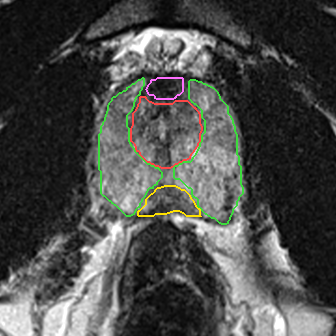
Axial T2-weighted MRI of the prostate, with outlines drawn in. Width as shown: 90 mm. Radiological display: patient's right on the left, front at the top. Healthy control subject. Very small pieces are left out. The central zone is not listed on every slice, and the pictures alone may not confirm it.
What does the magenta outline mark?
The anterior fibromuscular stroma.
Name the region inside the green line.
The peripheral zone (PZ).
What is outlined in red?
The transition zone.
The gland measures 39 mm transverse by 39 mm anteroposterior on this slice. The transition zone makes up about 25% of the gland's cross-section.